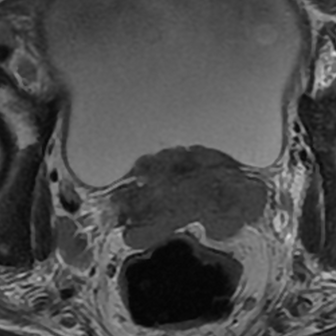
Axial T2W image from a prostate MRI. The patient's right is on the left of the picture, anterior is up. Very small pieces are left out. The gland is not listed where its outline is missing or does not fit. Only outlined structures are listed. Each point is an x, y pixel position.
The lesion (prostate region, across the midline): (206, 189).